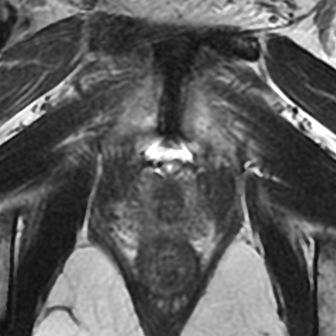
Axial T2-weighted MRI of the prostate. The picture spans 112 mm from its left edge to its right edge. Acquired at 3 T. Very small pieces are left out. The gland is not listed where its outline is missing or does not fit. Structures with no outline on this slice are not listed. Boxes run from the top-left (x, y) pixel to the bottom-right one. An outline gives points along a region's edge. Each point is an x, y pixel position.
The slice passes through the prostate at the apex. Prostate: box (114, 155) to (216, 241). Position of the periprostatic adipose tissue: outline 149,133 189,137 194,144 194,157 183,160 165,158 164,154 141,154 137,151 137,144. It lies anterior to the gland. In the midline the fat in front of the gland is 8 mm thick. Lesion 1 is in the right posterior gland, at box (121, 198) to (158, 237). Size on this slice: 15 x 9 mm. Lesion 2 is in the left posterior gland, at box (185, 207) to (211, 236). Size on this slice: 11 x 8 mm.